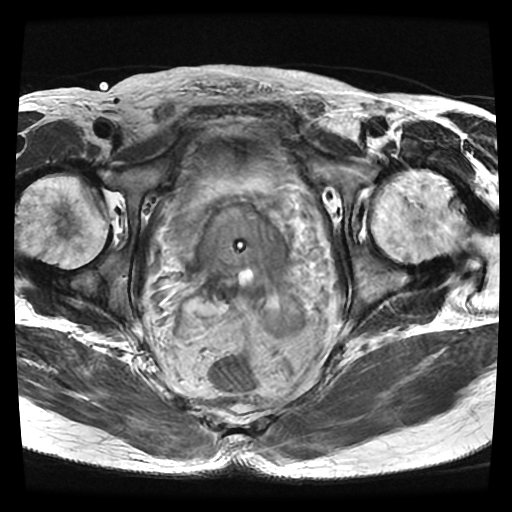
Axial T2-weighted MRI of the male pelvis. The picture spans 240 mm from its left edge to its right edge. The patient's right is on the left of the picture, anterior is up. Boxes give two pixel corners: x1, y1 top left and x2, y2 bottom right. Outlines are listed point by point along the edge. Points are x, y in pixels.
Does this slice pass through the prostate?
Yes.
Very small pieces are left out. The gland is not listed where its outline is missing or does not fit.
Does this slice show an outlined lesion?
Yes, one.
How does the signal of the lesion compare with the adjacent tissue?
Hypointense.
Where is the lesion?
Box x1=207 y1=270 x2=242 y2=302.
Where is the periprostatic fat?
Box x1=145 y1=200 x2=193 y2=335; box x1=277 y1=172 x2=344 y2=323.
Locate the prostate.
Box x1=190 y1=196 x2=291 y2=307.
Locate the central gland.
Box x1=208 y1=204 x2=279 y2=268.
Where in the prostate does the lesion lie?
In the right posterior gland.